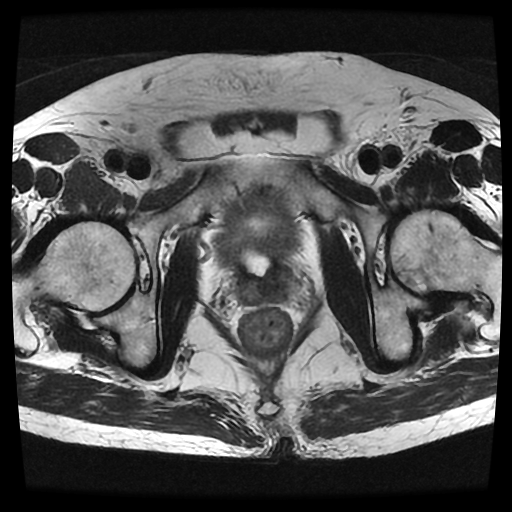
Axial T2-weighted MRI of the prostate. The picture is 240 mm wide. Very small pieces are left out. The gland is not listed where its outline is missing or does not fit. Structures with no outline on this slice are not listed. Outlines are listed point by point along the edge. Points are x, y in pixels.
This slice is at the base. Position of the prostate gland: outline (278, 256) (291, 257) (302, 268) (302, 296) (280, 312) (237, 309) (231, 297) (235, 269) (256, 269). Central gland: outline (278, 260) (297, 269) (298, 293) (280, 307) (241, 308) (233, 295) (238, 272) (257, 274). The periprostatic adipose tissue appears in 2 pieces: outline (213, 220) (222, 220) (224, 223) (224, 250) (232, 263) (228, 281) (229, 294) (233, 301) (233, 316) (230, 319) (222, 318) (200, 300) (198, 237) (200, 231); outline (305, 213) (310, 214) (312, 217) (316, 233) (318, 250) (328, 294) (327, 302) (321, 302) (317, 298) (309, 276) (304, 269) (296, 263) (296, 257) (302, 250) (298, 224) (300, 218) (307, 215). It is outlined on both sides of the prostate. The lesion lies in the central gland on both sides of the midline: outline (277, 264) (283, 266) (283, 278) (279, 282) (278, 292) (269, 297) (257, 296) (255, 293) (257, 280) (266, 269). Size on this slice: 19 x 11 mm. It is hypointense to the adjacent prostate tissue. The gland measures 34 mm transverse by 25 mm anteroposterior on this slice.